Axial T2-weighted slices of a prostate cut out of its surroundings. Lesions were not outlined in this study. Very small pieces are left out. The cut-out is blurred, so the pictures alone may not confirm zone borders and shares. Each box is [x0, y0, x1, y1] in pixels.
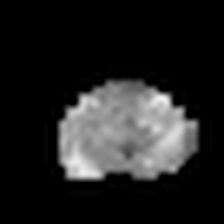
Picture 1. Position of the central gland: box [79, 80, 178, 160].
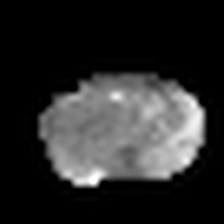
Picture 2. The central gland is at box [66, 73, 171, 153].
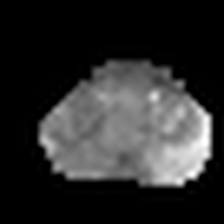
Picture 3. The central gland is at box [72, 60, 198, 160].
Summary: The prostate has its largest area on picture 3. The central gland accounts for about 55% of the outlined gland volume.